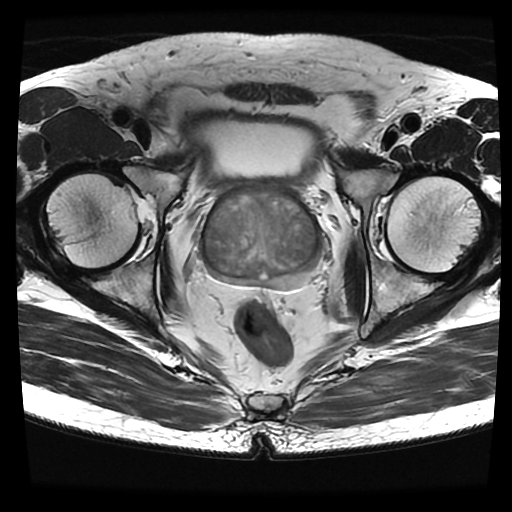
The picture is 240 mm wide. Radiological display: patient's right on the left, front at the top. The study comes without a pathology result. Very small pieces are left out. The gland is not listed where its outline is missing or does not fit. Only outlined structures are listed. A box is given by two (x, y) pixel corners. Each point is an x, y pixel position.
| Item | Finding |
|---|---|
| Study | Axial T2W image from a prostate MRI |
| Level | mid-gland |
| Prostate gland | box (200, 184)-(331, 292) |
| Central gland | (254, 233) |
| Periprostatic fat | (183, 235); (322, 192); on both sides of the gland |
| Lesion | none outlined |
| Gland size | 61 x 51 mm (transverse x anteroposterior) |